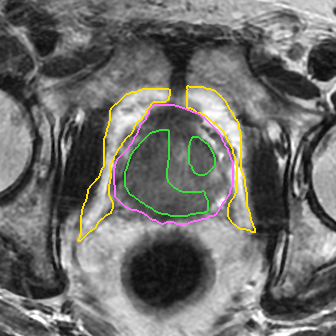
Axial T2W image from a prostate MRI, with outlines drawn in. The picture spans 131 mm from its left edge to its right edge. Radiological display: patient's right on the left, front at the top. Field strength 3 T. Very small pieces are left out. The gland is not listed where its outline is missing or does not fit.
- The yellow line outlines the periprostatic adipose tissue.
- The magenta line outlines the prostate gland.
- Outlined in green: a lesion in the right side of the gland, crossing the midline, in 2 parts on this slice.
This slice is at the mid-gland. The lesion is mildly hypointense to the adjacent prostate tissue. The gland measures 45 mm transverse by 45 mm anteroposterior on this slice.